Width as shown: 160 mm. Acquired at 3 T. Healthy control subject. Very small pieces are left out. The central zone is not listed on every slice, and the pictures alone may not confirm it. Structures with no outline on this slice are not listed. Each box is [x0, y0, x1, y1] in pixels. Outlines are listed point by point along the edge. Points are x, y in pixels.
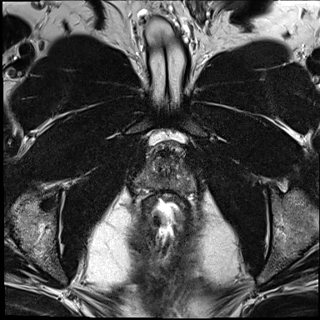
- Axial T2W image from a prostate MRI.
- Peripheral zone (PZ): outline 150,160 154,162 153,169 155,172 166,177 171,177 173,174 178,173 182,165 188,173 187,184 177,191 150,185 146,178 146,168.
- The anterior fibromuscular stroma (AFMS) is at box [158, 150, 175, 155].